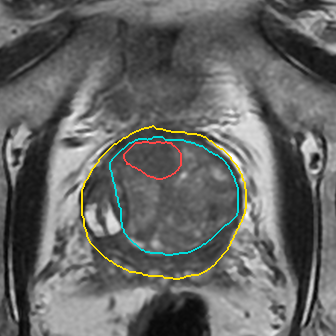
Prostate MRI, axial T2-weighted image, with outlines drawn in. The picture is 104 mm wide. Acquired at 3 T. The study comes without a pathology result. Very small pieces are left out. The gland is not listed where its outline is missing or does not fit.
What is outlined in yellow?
The prostate.
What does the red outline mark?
A lesion in the right anterior central gland, crossing the midline.
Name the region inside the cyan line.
The central gland.
Relative to the tissue around it, the lesion is mildly hypointense. The gland measures 50 mm transverse by 47 mm anteroposterior on this slice.